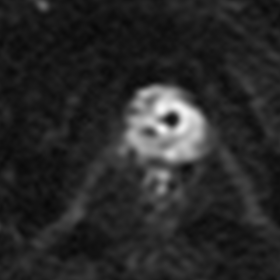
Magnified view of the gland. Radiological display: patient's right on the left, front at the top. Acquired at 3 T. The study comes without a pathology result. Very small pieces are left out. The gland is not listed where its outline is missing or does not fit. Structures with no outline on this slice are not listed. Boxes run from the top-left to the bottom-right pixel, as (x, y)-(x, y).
- DWI of the prostate at b = 1500 s/mm², axial slice.
- Position of the prostate: box (94, 59)-(220, 178).
- The lesion (right side of the gland, crossing the midline): box (108, 80)-(178, 168). It takes up about 35% of the gland's cross-section. Relative to the tissue around it, it is markedly hyperintense.